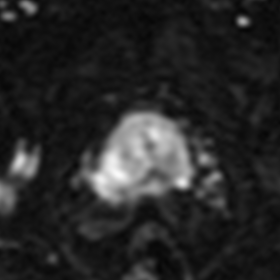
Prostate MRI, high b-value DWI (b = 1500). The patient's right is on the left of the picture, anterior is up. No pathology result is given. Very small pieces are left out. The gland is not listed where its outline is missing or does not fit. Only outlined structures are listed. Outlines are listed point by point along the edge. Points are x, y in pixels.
Position of the prostate gland: outline 132,104 158,104 181,115 198,145 201,187 194,197 170,198 123,221 93,224 72,204 75,166 95,133. The lesion is in the right posterior gland, at outline 110,141 118,142 138,176 138,200 128,208 108,208 92,200 92,179 108,156. It is hyperintense to the adjacent prostate tissue.